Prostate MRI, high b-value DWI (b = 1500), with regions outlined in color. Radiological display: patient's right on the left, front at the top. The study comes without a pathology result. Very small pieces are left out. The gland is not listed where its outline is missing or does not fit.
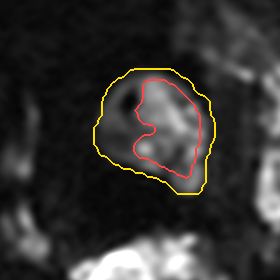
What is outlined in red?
A lesion in the left side of the gland, crossing the midline.
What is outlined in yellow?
The prostate gland.
The lesion is markedly hyperintense to the adjacent prostate tissue.